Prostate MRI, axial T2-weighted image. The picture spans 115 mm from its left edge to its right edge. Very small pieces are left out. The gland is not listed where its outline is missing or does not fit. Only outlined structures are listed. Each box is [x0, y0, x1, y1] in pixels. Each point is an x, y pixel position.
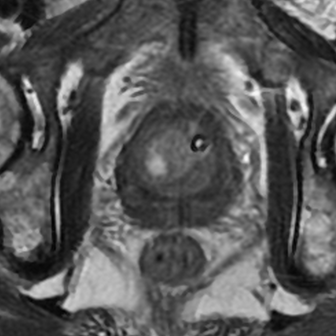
{"prostate": "box [113, 101, 245, 233]", "central gland": "(176, 155)", "periprostatic fat": "(219, 83); anterior to and on both sides of the gland; 1.2 times the gland's area", "lesion": "left posterior gland; (208, 205); 19 x 12 mm; mildly hypointense to the adjacent tissue", "gland size": "45 x 45 mm (transverse x anteroposterior)"}